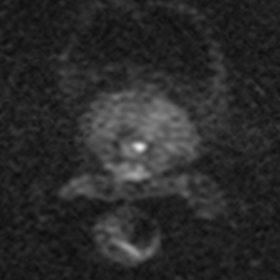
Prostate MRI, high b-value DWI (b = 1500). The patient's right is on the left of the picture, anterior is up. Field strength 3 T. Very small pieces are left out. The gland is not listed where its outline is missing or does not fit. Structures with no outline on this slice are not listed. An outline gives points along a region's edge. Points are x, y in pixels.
- The prostate gland is at outline (115, 89) (160, 89) (184, 100) (196, 115) (204, 135) (201, 163) (148, 187) (121, 187) (91, 166) (81, 156) (76, 143) (76, 113) (94, 97).
- This slice has no outlined lesion.